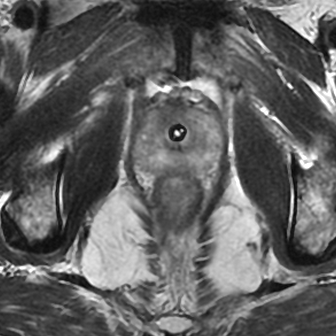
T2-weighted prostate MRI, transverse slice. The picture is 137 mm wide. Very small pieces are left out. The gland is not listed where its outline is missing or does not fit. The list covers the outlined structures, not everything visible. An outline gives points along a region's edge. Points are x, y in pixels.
The slice passes through the prostate at the apex. Position of the prostate: outline 173,91 199,94 218,115 223,154 202,180 148,177 132,167 128,156 142,106. The periprostatic adipose tissue is at outline 142,75 160,80 206,75 220,83 226,97 226,110 220,111 207,98 188,91 174,91 144,98 140,90. It is outlined anterior to the prostate. The lesion is in the anterior gland on both sides of the midline, at outline 170,96 186,98 192,103 190,123 172,121 165,130 159,130 159,110 164,100. It measures 17 x 13 mm. It is hypointense to the adjacent prostate tissue.